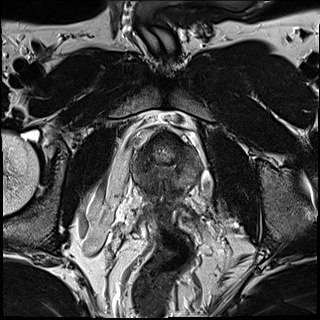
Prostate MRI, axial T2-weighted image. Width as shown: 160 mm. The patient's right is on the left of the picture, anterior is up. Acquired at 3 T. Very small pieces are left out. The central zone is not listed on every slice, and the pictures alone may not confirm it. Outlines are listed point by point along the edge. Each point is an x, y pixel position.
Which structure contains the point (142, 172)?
The peripheral zone (PZ).
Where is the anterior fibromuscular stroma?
Outline 157,134 176,134 178,139 163,139 160,141 153,141 152,136.
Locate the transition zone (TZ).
Outline 168,143 176,143 180,146 180,159 176,163 159,165 155,161 154,150 158,146.